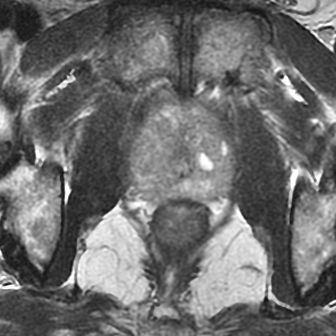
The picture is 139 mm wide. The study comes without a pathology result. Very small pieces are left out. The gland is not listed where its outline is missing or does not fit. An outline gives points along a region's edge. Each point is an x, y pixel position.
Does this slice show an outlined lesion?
No.
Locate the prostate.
Outline (183, 100) (203, 101) (226, 125) (235, 151) (233, 187) (212, 202) (140, 198) (130, 182) (136, 137) (163, 104).
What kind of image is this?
Prostate MRI, axial T2-weighted image.
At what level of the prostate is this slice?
Apex.